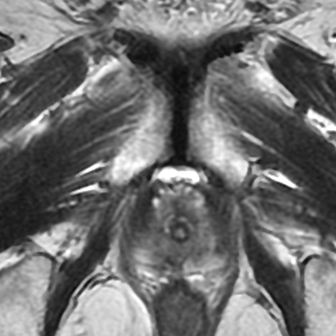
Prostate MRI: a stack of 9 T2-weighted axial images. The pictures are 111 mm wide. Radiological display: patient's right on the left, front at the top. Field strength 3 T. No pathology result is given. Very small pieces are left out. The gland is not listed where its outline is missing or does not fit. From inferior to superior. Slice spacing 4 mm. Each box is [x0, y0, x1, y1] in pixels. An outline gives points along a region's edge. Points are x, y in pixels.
Picture 1, apex. Position of the periprostatic fat: (159, 170). Lesion 1 (right posterior gland, crossing the midline): (170, 263).
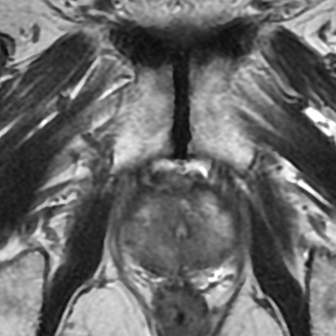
Picture 2, apex. Position of the periprostatic fat: (203, 167). Lesion 1 (posterior gland on both sides of the midline, in 2 parts on this slice): outline 128,239 141,242 160,253 167,259 171,269 168,272 158,273 147,266 140,265 127,249; box [175, 227, 225, 269]. Lesion 2 lies in the right anterior gland: (136, 225).
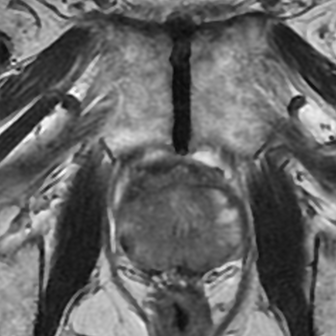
Picture 3, mid-gland. The periprostatic fat is at (144, 152). Lesion 1 is in the left posterior gland, at (207, 250).
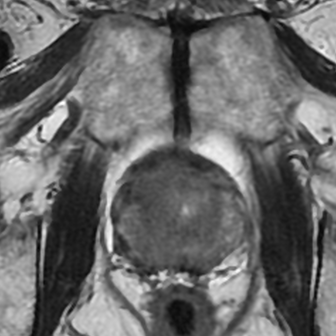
Picture 4, mid-gland. Position of the periprostatic fat: (220, 144). Lesion 1 lies in the right posterior gland, crossing the midline: box [120, 221, 196, 270]. Lesion 3 lies in the right anterior gland: (150, 180).
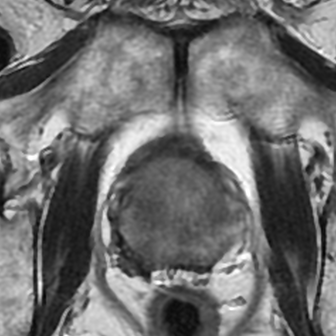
Picture 5, mid-gland. The periprostatic fat is at (225, 136).
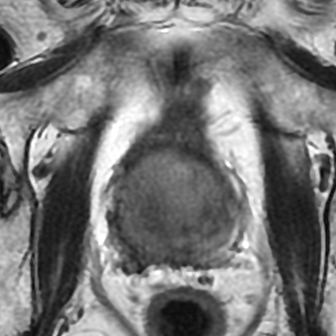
Picture 6, mid-gland. The periprostatic fat lies on both sides: on the right at (140, 110); on the left at (232, 135). Lesion 4 lies in the right posterior gland: box [113, 191, 181, 265].
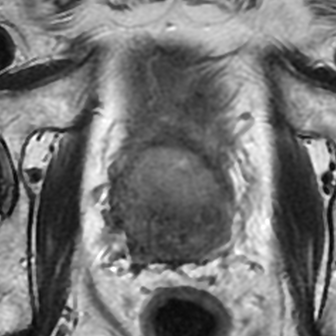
Picture 7, base. The periprostatic fat lies on both sides: on the right at (107, 133); on the left at (252, 183). Lesion 4 lies in the prostate region, mostly left of the midline: box [145, 202, 230, 259].
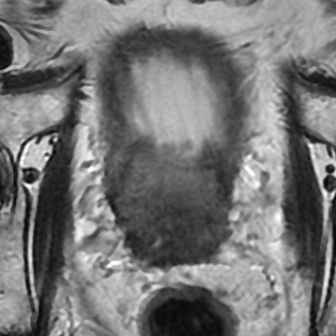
Picture 8, base. Lesion 4 lies in the prostate region, across the midline: box [143, 200, 223, 263].
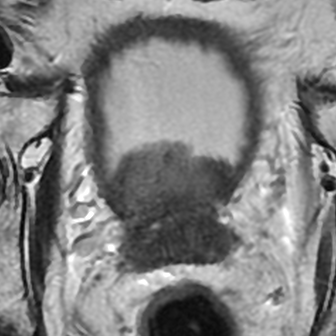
Picture 9. Lesion 4 (prostate region, across the midline): (167, 238).
Summary: Prostate: 47 mm transverse, 45 mm anteroposterior, 36 mm craniocaudal; outlined volume about 48 mL. Lesion 1: posterior gland on both sides of the midline, apex to mid-gland, outlined on pictures 1 to 4, largest on picture 4 (26 x 16 mm), about 3.8 mL. Lesion 2 is in the right anterior gland, apex, on picture 2 (12 x 9 mm), about 0.3 mL. Lesion 3: right anterior gland, mid-gland, outlined on picture 4 (19 x 14 mm), about 0.7 mL. Lesion 4: prostate region, across the midline, outlined on pictures 6 to 9, largest on picture 9 (44 x 24 mm), about 7.9 mL. Outlined periprostatic fat: about 18 mL, or 0.4 times the gland's volume.